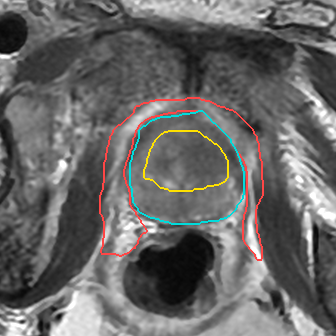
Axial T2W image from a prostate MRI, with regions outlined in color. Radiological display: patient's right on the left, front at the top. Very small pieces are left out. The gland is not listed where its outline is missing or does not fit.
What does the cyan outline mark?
The prostate.
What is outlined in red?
The periprostatic fat.
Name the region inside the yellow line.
The central gland.